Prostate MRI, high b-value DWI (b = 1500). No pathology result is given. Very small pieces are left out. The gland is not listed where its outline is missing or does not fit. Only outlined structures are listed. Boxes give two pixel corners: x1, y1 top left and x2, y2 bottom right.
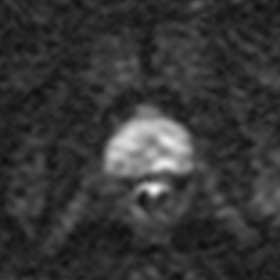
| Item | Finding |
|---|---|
| Prostate gland | box x1=97 y1=96 x2=205 y2=186 |
| Lesion | none outlined |